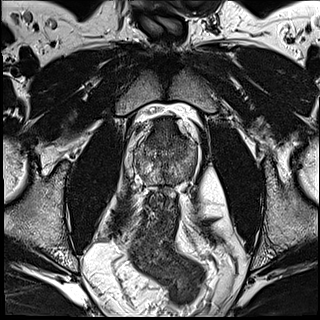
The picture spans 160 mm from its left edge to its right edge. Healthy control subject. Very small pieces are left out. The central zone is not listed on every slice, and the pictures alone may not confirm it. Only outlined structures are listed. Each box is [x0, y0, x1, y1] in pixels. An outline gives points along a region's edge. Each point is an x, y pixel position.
- Axial T2-weighted MRI of the prostate.
- The peripheral zone lies on both sides: on the right at box [136, 145, 160, 183]; on the left at outline 189,137 197,151 197,161 192,172 183,181 177,181 175,179 175,174 170,167 184,159 189,145.
- Position of the transition zone (TZ): box [150, 133, 184, 165].
- Position of the anterior fibromuscular stroma (AFMS): box [152, 127, 181, 134].
- About 35% of the gland's area here is transition zone.
- The peripheral zone is hyperintense to the transition zone.